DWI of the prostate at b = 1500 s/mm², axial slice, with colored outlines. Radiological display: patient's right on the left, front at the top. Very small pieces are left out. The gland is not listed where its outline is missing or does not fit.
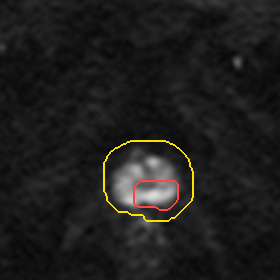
- Yellow: the prostate gland.
- The red line outlines a lesion in the left posterior gland, crossing the midline.
Relative to the tissue around it, the lesion is markedly hyperintense.